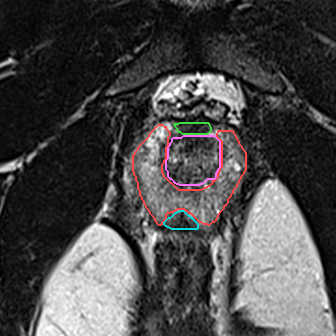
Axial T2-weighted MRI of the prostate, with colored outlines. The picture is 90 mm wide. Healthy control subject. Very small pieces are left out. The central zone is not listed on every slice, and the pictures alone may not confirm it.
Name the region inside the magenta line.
The transition zone.
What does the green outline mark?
The anterior fibromuscular stroma.
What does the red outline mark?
The peripheral zone (PZ).
The gland measures 31 mm transverse by 29 mm anteroposterior on this slice. The transition zone makes up about 25% of the gland's cross-section. The peripheral zone is hyperintense to the transition zone.